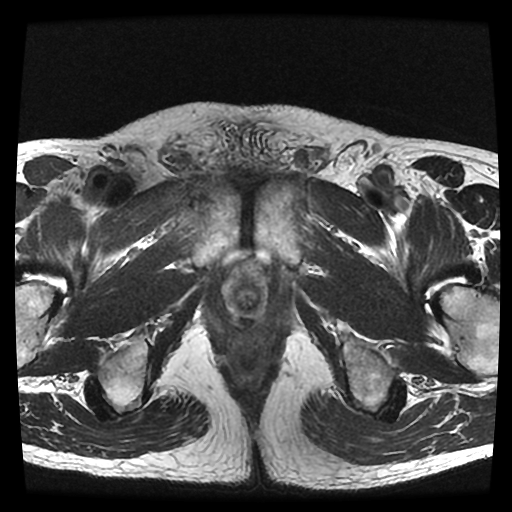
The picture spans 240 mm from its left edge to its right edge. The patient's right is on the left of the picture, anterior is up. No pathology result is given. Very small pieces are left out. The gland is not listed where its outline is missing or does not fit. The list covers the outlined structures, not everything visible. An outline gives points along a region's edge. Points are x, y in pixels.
Findings: Axial T2W image from a prostate MRI. This slice is at the apex. Position of the prostate gland: outline (249, 259) (265, 264) (271, 281) (269, 312) (257, 321) (235, 317) (220, 300) (227, 275). Position of the periprostatic adipose tissue: outline (249, 248) (266, 249) (271, 255) (270, 265) (263, 265) (254, 256) (247, 257) (229, 265) (218, 264) (220, 255) (227, 250). It is outlined anterior to the prostate. No lesion is outlined on this slice.